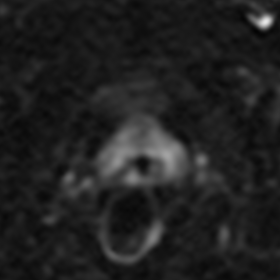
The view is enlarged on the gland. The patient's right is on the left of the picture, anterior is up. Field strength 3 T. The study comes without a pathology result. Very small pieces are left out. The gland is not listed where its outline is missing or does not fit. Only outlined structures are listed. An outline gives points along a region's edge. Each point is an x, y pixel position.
Findings: Axial diffusion-weighted MRI of the prostate (b = 1500 s/mm²). The prostate is at outline 134,100 165,101 177,124 197,140 198,184 189,197 109,197 91,189 83,174 87,145. This slice has no outlined lesion.